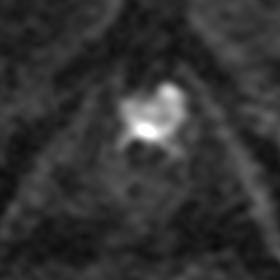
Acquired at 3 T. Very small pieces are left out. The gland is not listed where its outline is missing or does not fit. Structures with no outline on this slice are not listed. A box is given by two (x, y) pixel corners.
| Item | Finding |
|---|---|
| Study | DWI of the prostate at b = 1500 s/mm², axial slice |
| Prostate | box (110, 75)-(194, 155) |
| Lesion | right posterior gland, crossing the midline; box (129, 113)-(162, 141); markedly hyperintense to the adjacent tissue |